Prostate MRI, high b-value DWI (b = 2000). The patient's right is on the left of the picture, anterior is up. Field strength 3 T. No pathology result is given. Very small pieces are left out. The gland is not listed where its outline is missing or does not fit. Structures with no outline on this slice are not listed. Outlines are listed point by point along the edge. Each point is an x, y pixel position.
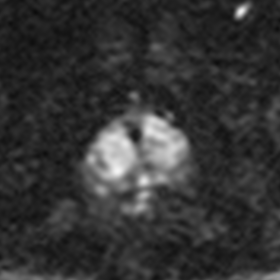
The prostate gland is at outline (154, 101) (163, 103) (196, 133) (203, 157) (203, 184) (196, 196) (73, 202) (69, 153) (92, 120) (115, 107). No lesion is outlined on this slice.